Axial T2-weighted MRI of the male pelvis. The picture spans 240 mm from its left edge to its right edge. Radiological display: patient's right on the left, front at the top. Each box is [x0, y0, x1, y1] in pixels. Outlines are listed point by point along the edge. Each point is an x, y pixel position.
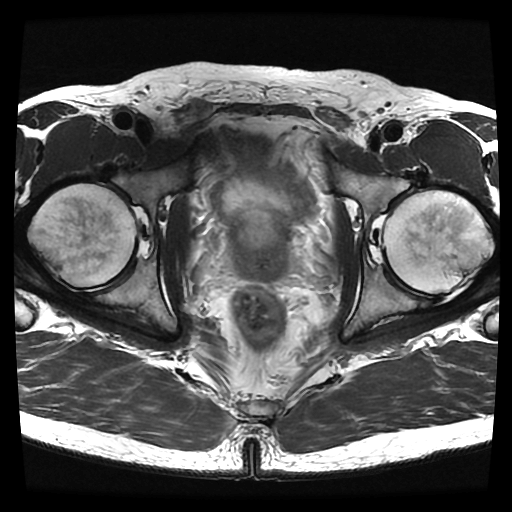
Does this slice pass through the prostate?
Yes.
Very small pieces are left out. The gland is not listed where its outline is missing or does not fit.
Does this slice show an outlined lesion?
Yes, one.
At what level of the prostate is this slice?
Base.
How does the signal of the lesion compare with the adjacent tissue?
Mildly hypointense.
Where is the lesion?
Outline 266,251 278,251 285,256 287,273 284,277 255,279 243,271 243,260 248,255.
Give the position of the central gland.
Outline 253,207 271,211 284,226 284,238 272,250 249,251 236,244 237,220.
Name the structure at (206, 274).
The periprostatic fat.
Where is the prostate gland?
Outline 253,201 277,205 289,216 296,257 295,272 285,282 254,286 233,270 226,254 230,221 239,208.